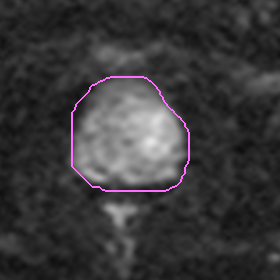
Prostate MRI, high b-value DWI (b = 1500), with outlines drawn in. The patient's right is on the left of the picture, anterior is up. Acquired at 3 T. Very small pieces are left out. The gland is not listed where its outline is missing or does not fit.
The magenta line outlines the prostate.